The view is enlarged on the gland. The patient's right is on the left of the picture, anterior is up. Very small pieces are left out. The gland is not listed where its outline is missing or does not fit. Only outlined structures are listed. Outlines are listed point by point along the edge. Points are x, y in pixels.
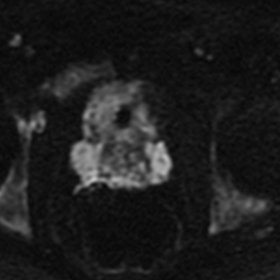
Findings: DWI of the prostate at b = 1500 s/mm², axial slice. The prostate is at outline (107, 75) (125, 77) (146, 87) (155, 96) (159, 120) (165, 128) (176, 165) (174, 189) (155, 193) (144, 199) (101, 199) (75, 189) (62, 179) (58, 166) (59, 150) (73, 136) (89, 86). The lesion is in the posterior gland on both sides of the midline, at outline (85, 137) (99, 139) (106, 154) (109, 147) (116, 143) (159, 139) (167, 157) (165, 177) (152, 189) (136, 195) (85, 189) (77, 183) (73, 174) (73, 148). It takes up about 40% of the gland's cross-section. Relative to the tissue around it, it is hyperintense.